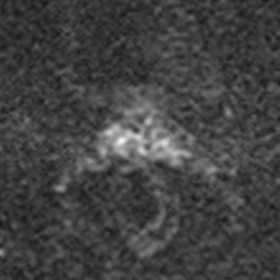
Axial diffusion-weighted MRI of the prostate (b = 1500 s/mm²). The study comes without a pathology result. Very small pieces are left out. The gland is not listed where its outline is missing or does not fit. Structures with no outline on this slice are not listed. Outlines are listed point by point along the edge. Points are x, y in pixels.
The lesion (prostate region, across the midline): outline (112, 117) (125, 117) (146, 132) (169, 130) (187, 145) (189, 166) (185, 170) (140, 168) (109, 160) (101, 147) (101, 126).